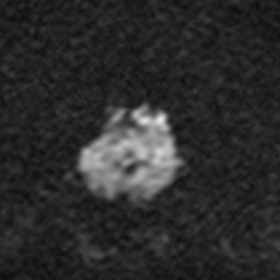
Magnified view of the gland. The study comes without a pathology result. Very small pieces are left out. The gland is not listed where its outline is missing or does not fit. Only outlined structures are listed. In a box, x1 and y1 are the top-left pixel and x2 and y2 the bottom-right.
Findings: Axial diffusion-weighted MRI of the prostate (b = 1500 s/mm²). Prostate gland: box x1=65 y1=91 x2=194 y2=212. Lesion 1 (left side of the gland): box x1=128 y1=100 x2=180 y2=174. It is hyperintense to the adjacent prostate tissue. Lesion 2 (right posterior gland): box x1=78 y1=146 x2=128 y2=201.